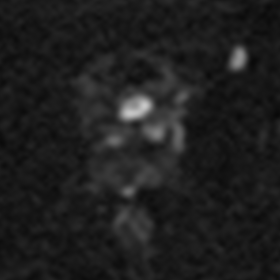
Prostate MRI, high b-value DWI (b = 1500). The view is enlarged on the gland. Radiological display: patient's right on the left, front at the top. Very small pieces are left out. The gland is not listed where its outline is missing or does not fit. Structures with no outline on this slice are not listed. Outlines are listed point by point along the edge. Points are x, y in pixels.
The lesion (prostate region, mostly left of the midline): outline (134, 84) (150, 86) (152, 110) (175, 107) (191, 119) (196, 136) (187, 159) (165, 160) (140, 148) (135, 129) (116, 120) (121, 92).